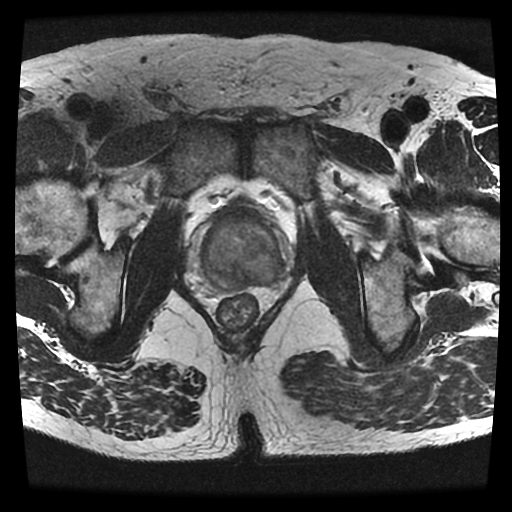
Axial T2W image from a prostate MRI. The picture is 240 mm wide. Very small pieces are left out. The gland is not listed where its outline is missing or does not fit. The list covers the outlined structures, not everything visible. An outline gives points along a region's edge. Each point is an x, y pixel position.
Level: mid-gland. The prostate gland is at outline 241,200 258,201 278,217 295,252 292,280 281,290 202,295 187,273 193,233 205,219. Periprostatic adipose tissue: outline 224,173 232,173 241,180 264,173 285,188 295,201 300,218 296,245 291,245 273,212 254,200 226,201 216,205 198,221 182,243 190,196 210,178. It lies anterior to and on both sides of the gland. Its area is about 0.5 times that of the gland on this slice. The lesion (left side of the gland): outline 257,231 270,236 280,260 278,276 266,283 247,282 239,270 243,245. Size on this slice: 25 x 19 mm.